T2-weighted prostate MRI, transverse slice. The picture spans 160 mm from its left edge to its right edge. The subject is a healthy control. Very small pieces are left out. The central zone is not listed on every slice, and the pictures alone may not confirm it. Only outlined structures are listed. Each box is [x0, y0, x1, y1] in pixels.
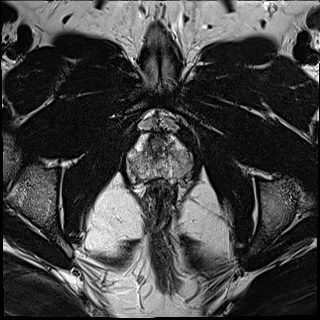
- Position of the peripheral zone (PZ): box [127, 133, 193, 179].
- The transition zone is at box [145, 134, 171, 161].
- Anterior fibromuscular stroma: box [145, 129, 170, 134].
- On this slice the prostate is 33 mm wide and 25 mm front to back.
- The peripheral zone is hyperintense to the transition zone.